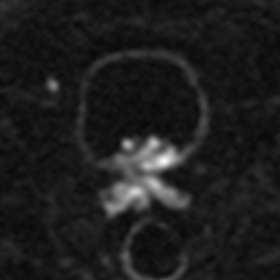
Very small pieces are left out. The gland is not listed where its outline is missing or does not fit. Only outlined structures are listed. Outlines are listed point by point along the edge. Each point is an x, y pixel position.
Axial diffusion-weighted MRI of the prostate (b = 1500 s/mm²). The lesion (prostate region, mostly right of the midline): outline 133,174 169,174 173,178 170,203 162,211 150,208 138,217 109,217 98,205 99,186 112,177.